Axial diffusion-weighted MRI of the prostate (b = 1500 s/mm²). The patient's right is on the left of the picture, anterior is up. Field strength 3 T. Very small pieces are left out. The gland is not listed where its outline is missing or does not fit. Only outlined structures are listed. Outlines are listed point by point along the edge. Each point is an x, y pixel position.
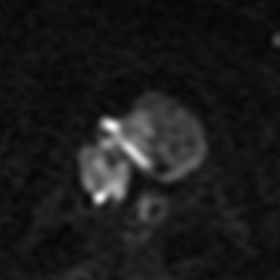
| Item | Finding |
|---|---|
| Prostate gland | outline (144, 88) (166, 88) (199, 114) (210, 132) (210, 155) (184, 181) (139, 181) (113, 209) (93, 206) (74, 179) (78, 139) (95, 129) (97, 113) (126, 109) (128, 97) |
| Lesion | right side of the gland, crossing the midline; outline (140, 106) (157, 117) (153, 162) (121, 183) (116, 202) (96, 202) (81, 189) (82, 160) (107, 121) (130, 116); about 45% of the gland's cross-section; markedly hyperintense to the adjacent tissue |